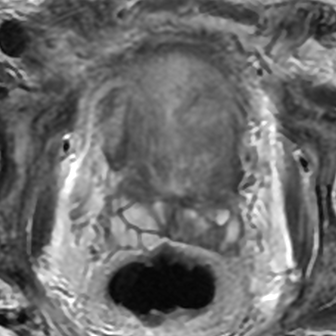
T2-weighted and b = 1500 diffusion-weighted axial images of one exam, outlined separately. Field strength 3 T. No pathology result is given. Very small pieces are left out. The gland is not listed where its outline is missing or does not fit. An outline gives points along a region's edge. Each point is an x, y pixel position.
T2: lesion at outline (197, 68) (221, 77) (238, 104) (233, 183) (212, 206) (184, 203) (150, 179) (152, 161) (186, 144) (182, 102).
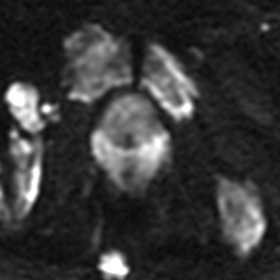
DWI: lesion at outline (98, 129) (124, 148) (135, 148) (162, 136) (170, 142) (165, 172) (157, 180) (108, 180) (87, 150) (88, 138).
The lesion outlined on T2 is in the left side of the gland. The lesion outlined on DWI is in the posterior gland on both sides of the midline.